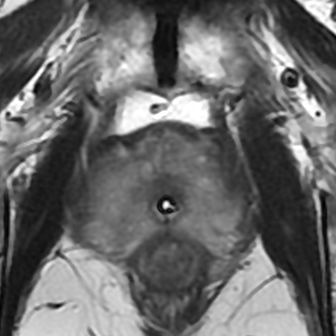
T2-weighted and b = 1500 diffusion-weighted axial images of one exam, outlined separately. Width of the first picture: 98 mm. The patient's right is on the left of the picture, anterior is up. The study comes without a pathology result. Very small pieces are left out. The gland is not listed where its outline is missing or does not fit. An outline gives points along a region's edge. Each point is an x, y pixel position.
T2: lesion at outline (117, 157) (148, 157) (158, 169) (150, 216) (130, 238) (84, 220) (88, 181).
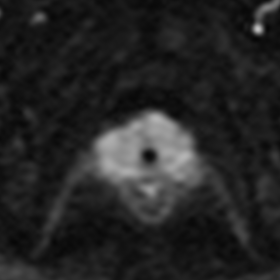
DWI: lesion at outline (116, 127) (130, 131) (138, 142) (142, 178) (112, 178) (93, 159) (98, 142).
The lesion outlined on T2 is in the right side of the gland and measures 26 x 20 mm. The lesion outlined on DWI is in the right side of the gland.